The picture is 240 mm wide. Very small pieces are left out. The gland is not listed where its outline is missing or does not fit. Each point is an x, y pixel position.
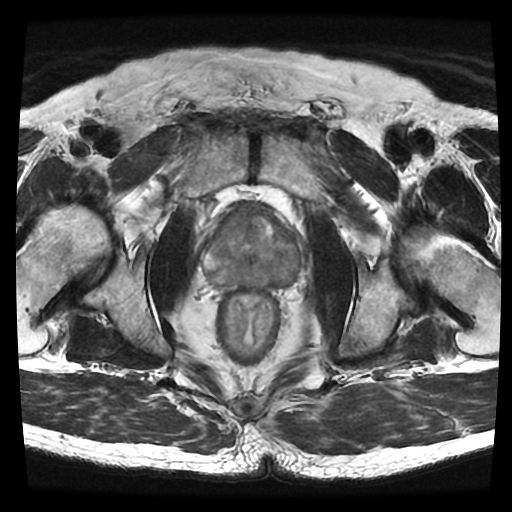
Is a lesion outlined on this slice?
Yes, one.
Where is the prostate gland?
(252, 246).
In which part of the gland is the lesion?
In the left posterior gland, crossing the midline.
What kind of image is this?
Axial T2W image from a prostate MRI.
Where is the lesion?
(279, 265).
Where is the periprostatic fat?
(210, 213).